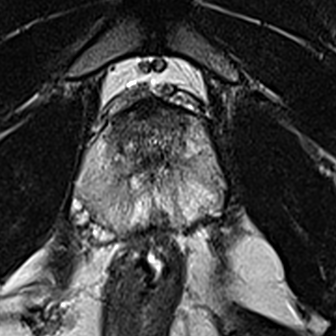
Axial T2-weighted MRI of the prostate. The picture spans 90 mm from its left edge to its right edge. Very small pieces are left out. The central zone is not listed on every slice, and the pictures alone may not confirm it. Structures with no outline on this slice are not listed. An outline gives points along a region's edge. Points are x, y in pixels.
Position of the peripheral zone (PZ): outline 194,118 224,167 220,209 189,226 166,207 143,209 123,234 101,222 80,191 80,178 106,126 114,124 114,157 132,175 158,175 185,159. The transition zone is at outline 163,107 177,107 193,120 187,152 161,173 129,172 113,156 115,121 152,116. Anterior fibromuscular stroma (AFMS): outline 138,103 164,103 167,108 158,110 153,118 121,116. The transition zone makes up about 30% of the gland's cross-section. The peripheral zone is hyperintense to the transition zone.